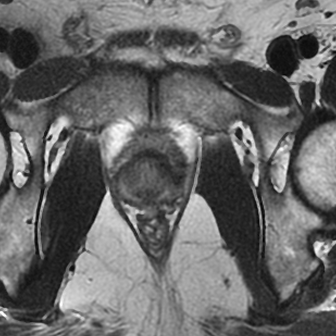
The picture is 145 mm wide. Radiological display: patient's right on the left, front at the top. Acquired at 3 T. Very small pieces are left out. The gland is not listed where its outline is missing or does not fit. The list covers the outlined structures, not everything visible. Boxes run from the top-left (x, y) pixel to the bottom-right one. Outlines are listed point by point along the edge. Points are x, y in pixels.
Axial T2-weighted MRI of the prostate. Level: mid-gland. Prostate gland: box (110, 132) to (195, 213). The periprostatic fat is at outline 127,111 144,112 151,118 183,114 201,121 205,128 205,148 200,160 173,135 145,132 125,141 102,171 98,162 100,133 113,117. It lies anterior to and on both sides of the gland. The lesion (left side of the gland): box (164, 139) to (190, 188). Size on this slice: 21 x 11 mm. Relative to the tissue around it, it is mildly hypointense. On this slice the prostate is 37 mm wide and 35 mm front to back.